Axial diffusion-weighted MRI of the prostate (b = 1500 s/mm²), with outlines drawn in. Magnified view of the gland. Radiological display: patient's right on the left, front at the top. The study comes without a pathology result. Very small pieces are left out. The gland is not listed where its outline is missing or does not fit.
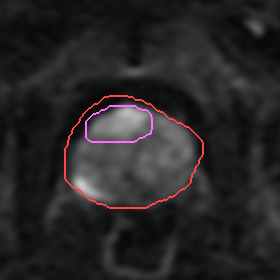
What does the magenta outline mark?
A lesion in the right anterior gland, crossing the midline.
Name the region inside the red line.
The prostate gland.
Relative to the tissue around it, the lesion is hyperintense.